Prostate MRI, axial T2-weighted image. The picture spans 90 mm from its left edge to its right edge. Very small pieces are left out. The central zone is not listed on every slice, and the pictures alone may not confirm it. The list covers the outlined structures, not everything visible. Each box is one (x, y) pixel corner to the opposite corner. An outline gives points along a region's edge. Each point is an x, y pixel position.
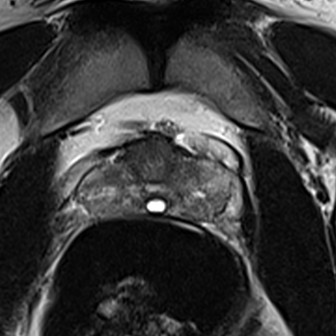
The peripheral zone (PZ) lies on both sides: on the right at box (78, 161) to (140, 214); on the left at box (173, 158) to (231, 221). The transition zone is at box (129, 141) to (175, 176). Position of the central zone: outline 190,161 199,165 199,184 176,199 133,197 119,179 120,173 129,173 143,182 159,182. The gland measures 41 mm transverse by 21 mm anteroposterior on this slice. The peripheral zone has higher T2 signal than the transition zone.